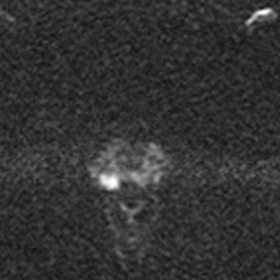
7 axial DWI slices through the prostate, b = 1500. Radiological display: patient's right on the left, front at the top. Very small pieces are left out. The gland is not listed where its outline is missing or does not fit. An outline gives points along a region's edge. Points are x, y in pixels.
Picture 1. Prostate: outline 122,138 155,140 169,152 173,160 173,173 161,189 126,185 119,191 107,191 89,177 88,168 97,151. The lesion is in the right posterior gland, at outline 110,169 122,176 120,186 115,189 103,187 98,181 100,174.
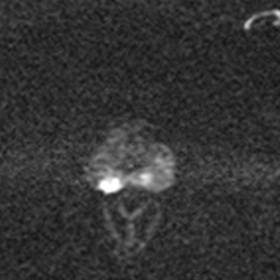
Picture 2. The prostate is at outline 118,126 135,126 148,138 173,148 179,158 179,183 176,188 163,195 129,191 115,197 95,197 91,193 87,185 87,167 93,147 104,134. The lesion (posterior gland on both sides of the midline): outline 166,152 173,158 175,183 161,191 146,187 127,187 115,193 99,193 94,187 95,177 105,171 123,174 143,163 150,154.
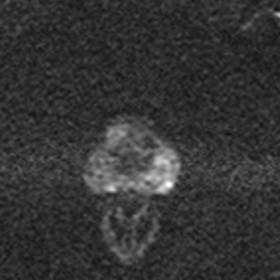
Picture 3. Position of the prostate: outline 119,116 143,118 181,150 185,160 183,179 168,198 155,199 140,193 95,195 85,189 83,177 87,159 100,138 104,123. The lesion is in the left posterior gland, crossing the midline, at outline 159,144 171,148 181,162 173,189 167,193 148,193 138,189 97,189 97,175 107,171 134,171 148,161 150,152.
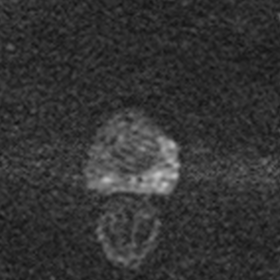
Picture 4. Position of the prostate: outline 123,108 143,108 179,140 185,175 176,193 164,199 149,199 129,195 97,195 87,191 85,163 89,145 100,127. The lesion (left posterior gland, crossing the midline): outline 158,134 165,134 177,148 181,177 176,188 157,195 136,191 103,191 95,185 95,175 109,171 130,171 150,163 156,152.
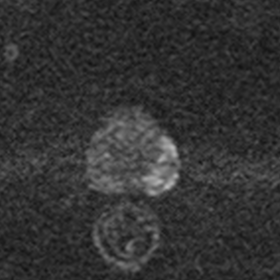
Picture 5. Prostate: outline 121,106 143,106 177,138 183,150 183,181 168,196 101,195 87,187 85,151 97,124. The lesion lies in the left posterior gland: outline 160,134 171,138 179,152 179,177 169,189 148,193 142,190 144,171 159,146.
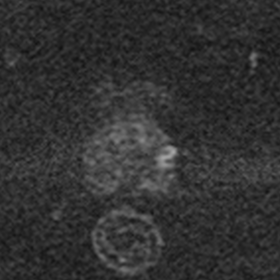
Picture 6. Position of the prostate: outline 109,108 141,110 153,116 177,144 179,169 169,187 159,193 131,191 109,197 89,193 81,181 81,142 92,125. The lesion is in the left posterior gland, at outline 165,142 169,142 175,148 175,165 171,177 159,187 148,187 148,175 152,168 152,155.
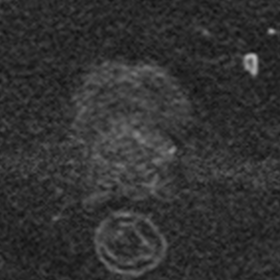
Picture 7. Position of the prostate: outline 104,59 165,65 185,83 195,103 197,123 183,143 183,163 177,177 167,189 145,199 123,197 103,187 81,155 73,124 73,98 92,68.
Summary: The prostate has its largest area on picture 7. The lesion is in the left posterior gland, crossing the midline, on pictures 1 to 6; hyperintense to the adjacent tissue on picture 4.